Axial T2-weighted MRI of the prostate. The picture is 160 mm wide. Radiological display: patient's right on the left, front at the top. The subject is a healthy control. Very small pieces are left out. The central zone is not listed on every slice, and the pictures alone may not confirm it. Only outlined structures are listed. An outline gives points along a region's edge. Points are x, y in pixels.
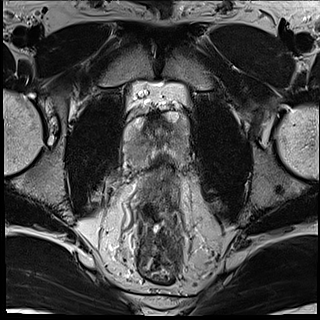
Position of the peripheral zone (PZ): outline 167,113 179,113 191,122 189,153 180,162 175,162 169,153 157,152 147,164 146,169 134,169 127,158 124,146 126,126 138,117 143,117 144,123 141,128 143,139 151,146 161,145 169,141 174,134 173,127 166,122. Position of the transition zone: outline 150,119 165,120 174,126 167,143 151,145 146,141 141,128. The anterior fibromuscular stroma is at outline 149,115 164,115 165,119 146,120. The gland measures 34 mm transverse by 28 mm anteroposterior on this slice. The transition zone makes up about 20% of the gland's cross-section. The peripheral zone has higher T2 signal than the transition zone.